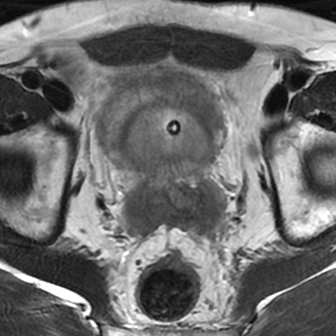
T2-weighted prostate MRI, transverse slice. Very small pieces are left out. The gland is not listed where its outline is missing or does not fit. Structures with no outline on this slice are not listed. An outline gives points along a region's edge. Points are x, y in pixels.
The slice passes through the prostate at the base. Position of the prostate gland: outline (152, 100) (193, 105) (216, 137) (213, 160) (184, 178) (190, 182) (213, 178) (226, 188) (224, 215) (206, 231) (186, 234) (161, 225) (144, 238) (133, 238) (125, 227) (124, 201) (144, 178) (123, 167) (116, 137) (126, 116). The lesion (prostate region, across the midline): outline (201, 178) (213, 178) (226, 188) (226, 208) (217, 224) (197, 234) (165, 224) (144, 238) (129, 233) (123, 204) (140, 181) (163, 185). It occupies about 40% of the gland on this slice.